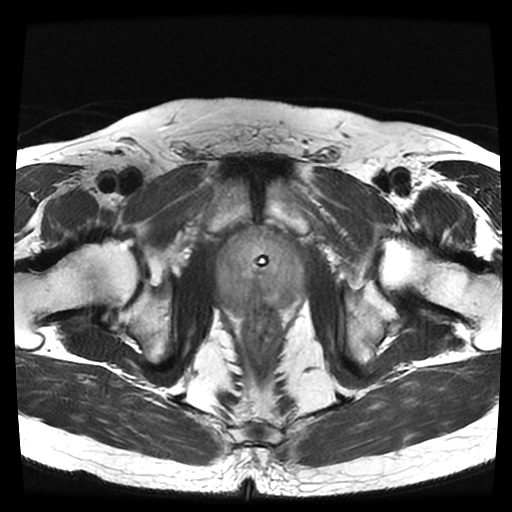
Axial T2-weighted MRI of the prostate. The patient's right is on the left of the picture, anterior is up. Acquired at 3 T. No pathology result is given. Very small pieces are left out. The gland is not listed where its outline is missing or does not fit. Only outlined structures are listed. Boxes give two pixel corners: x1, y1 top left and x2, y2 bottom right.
- This slice is at the apex.
- Position of the prostate: box x1=213 y1=223 x2=309 y2=319.
- The lesion (right side of the gland, crossing the midline): box x1=216 y1=228 x2=296 y2=313. It takes up about 55% of the gland's cross-section.